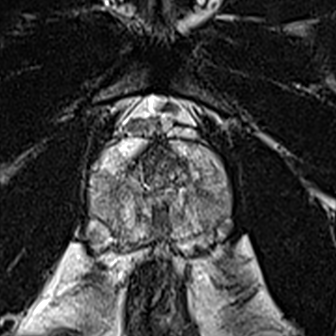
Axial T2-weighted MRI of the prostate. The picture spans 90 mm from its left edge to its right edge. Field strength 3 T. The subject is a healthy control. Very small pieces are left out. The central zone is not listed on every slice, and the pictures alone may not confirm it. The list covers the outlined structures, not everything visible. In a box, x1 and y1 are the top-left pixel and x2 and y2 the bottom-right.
{"peripheral zone (PZ)": "right box x1=90 y1=139 x2=150 y2=242; left box x1=167 y1=139 x2=232 y2=236", "transition zone (TZ)": "box x1=128 y1=147 x2=187 y2=205", "anterior fibromuscular stroma": "box x1=144 y1=137 x2=174 y2=148", "transition zone share": "about 20% of the gland's area", "peripheral zone signal": "hyperintense to the transition zone"}